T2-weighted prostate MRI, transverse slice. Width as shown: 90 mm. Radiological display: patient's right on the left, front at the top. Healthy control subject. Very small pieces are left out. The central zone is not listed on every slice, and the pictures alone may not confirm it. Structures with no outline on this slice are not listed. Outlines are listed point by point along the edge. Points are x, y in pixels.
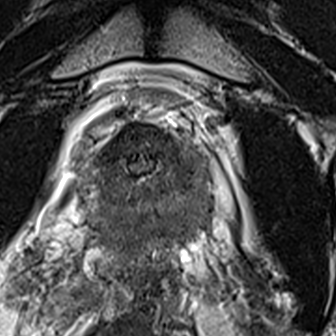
Peripheral zone: right part outline (93, 165) (108, 169) (115, 193) (134, 219) (136, 242) (131, 247) (113, 249) (91, 229) (85, 209) (85, 180); left part outline (179, 139) (192, 141) (196, 149) (209, 160) (214, 172) (214, 209) (192, 227) (182, 216) (188, 188) (188, 172). Position of the transition zone (TZ): outline (158, 165) (171, 165) (178, 173) (169, 198) (145, 207) (129, 204) (117, 190) (119, 175) (141, 178). The central zone is at outline (147, 217) (181, 221) (184, 232) (160, 243) (142, 243) (136, 237) (138, 226). The anterior fibromuscular stroma (AFMS) is at outline (127, 131) (163, 131) (172, 140) (127, 140) (115, 146) (108, 145) (108, 141). About 20% of the gland's area here is transition zone.